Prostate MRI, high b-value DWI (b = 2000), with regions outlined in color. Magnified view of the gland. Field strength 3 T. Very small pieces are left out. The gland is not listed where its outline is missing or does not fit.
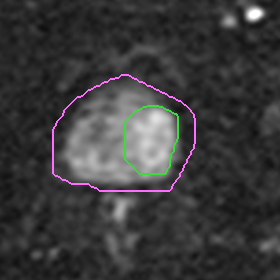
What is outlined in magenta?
The prostate.
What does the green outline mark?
A lesion in the left side of the gland.
Relative to the tissue around it, the lesion is hyperintense.